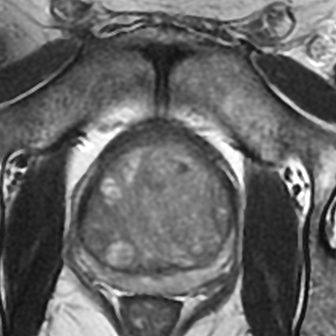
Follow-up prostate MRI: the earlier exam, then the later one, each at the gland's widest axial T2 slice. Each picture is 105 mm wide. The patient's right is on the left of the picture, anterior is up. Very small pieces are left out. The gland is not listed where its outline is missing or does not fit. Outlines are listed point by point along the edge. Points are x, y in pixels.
Position of the prostate gland: outline (161, 115) (217, 146) (246, 188) (234, 277) (187, 297) (135, 297) (101, 287) (77, 275) (68, 258) (71, 187) (104, 142).
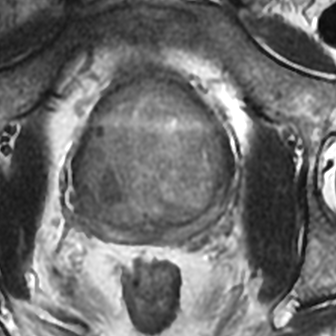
The prostate gland is at outline (140, 67) (184, 75) (238, 143) (232, 199) (215, 234) (194, 253) (110, 247) (75, 232) (57, 209) (60, 166) (83, 100) (120, 71).
Findings: The gland's cross-section measures 55 x 56 mm on the earlier exam and 56 x 58 mm (transverse x anteroposterior) on the later one.